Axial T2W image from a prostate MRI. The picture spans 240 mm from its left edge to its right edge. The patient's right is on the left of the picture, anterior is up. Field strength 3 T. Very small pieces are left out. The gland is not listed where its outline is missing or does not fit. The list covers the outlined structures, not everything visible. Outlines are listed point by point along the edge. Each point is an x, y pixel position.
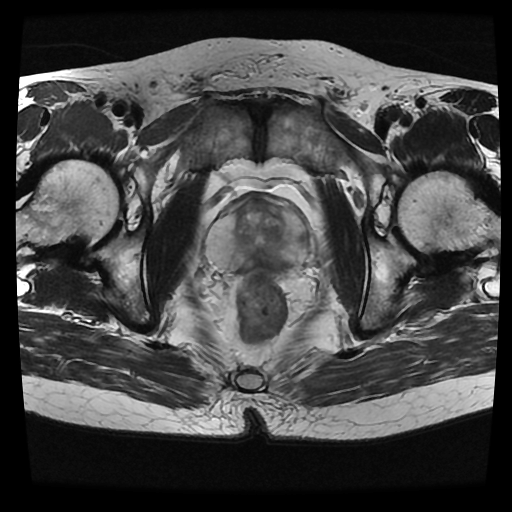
Findings: This slice is at the mid-gland. The prostate gland is at outline 254,194 278,196 306,217 314,257 303,268 263,268 247,277 218,277 203,264 204,236 226,208. Position of the central gland: outline 255,199 278,205 289,218 285,246 266,260 244,258 234,245 232,222. The periprostatic fat is at outline 275,156 302,161 318,183 336,264 323,266 316,258 316,236 304,216 277,197 255,195 227,208 208,227 202,239 201,266 196,276 189,279 178,268 178,260 192,231 197,199 209,168 220,168 232,158 261,163. It lies anterior to and on both sides of the gland. Anterior midline fat thickness: 16 mm. The lesion is in the left peripheral zone, at outline 301,230 305,230 309,236 308,249 306,250 299,250 295,247 296,236. It measures 10 x 6 mm. Relative to the tissue around it, it is mildly hypointense.